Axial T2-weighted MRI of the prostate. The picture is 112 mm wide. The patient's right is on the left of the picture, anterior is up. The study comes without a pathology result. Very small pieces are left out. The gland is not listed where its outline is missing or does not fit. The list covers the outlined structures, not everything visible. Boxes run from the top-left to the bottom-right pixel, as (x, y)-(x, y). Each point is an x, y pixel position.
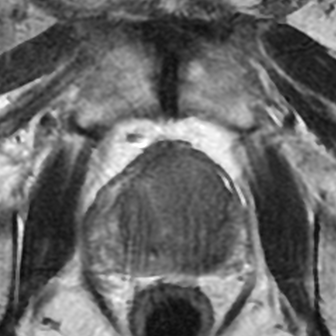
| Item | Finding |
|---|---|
| Level | mid-gland |
| Prostate | box (80, 139)-(258, 284) |
| Periprostatic fat | (122, 138); anterior to and on both sides of the gland, more on the right; 7 mm thick in the anterior midline |
| Lesion 1 | left side of the gland; box (168, 170)-(244, 277); 37 x 24 mm; about 30% of the gland's cross-section; mildly hypointense to the adjacent tissue |
| Lesion 2 | right side of the gland; (136, 227); 27 x 16 mm; mildly hypointense to the adjacent tissue |
| Gland size | 59 x 48 mm (transverse x anteroposterior) |